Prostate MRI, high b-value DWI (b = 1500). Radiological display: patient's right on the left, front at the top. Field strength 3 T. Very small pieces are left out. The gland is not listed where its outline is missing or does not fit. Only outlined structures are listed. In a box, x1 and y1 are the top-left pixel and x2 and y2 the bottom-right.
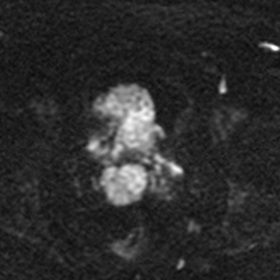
Findings: The lesion is in the prostate region, across the midline, at box x1=83 y1=107 x2=189 y2=211.